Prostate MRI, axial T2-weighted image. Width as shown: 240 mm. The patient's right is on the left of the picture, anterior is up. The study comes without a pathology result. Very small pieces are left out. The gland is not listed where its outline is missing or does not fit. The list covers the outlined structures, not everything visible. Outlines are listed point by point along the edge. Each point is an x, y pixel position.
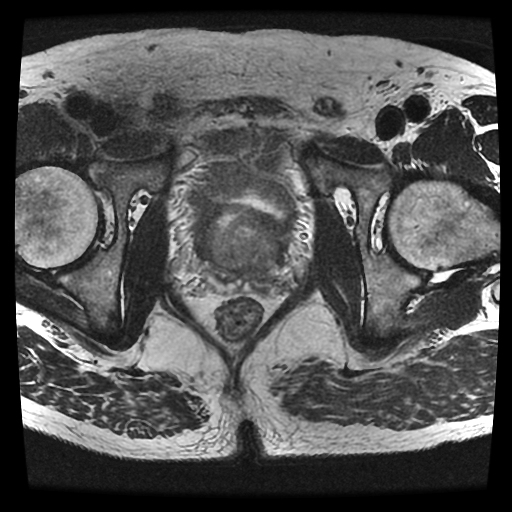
Level: base. Position of the prostate gland: outline (235, 210) (256, 214) (283, 244) (283, 260) (263, 275) (234, 276) (206, 247) (209, 227). This slice has no outlined lesion. On this slice the prostate is 36 mm wide and 30 mm front to back.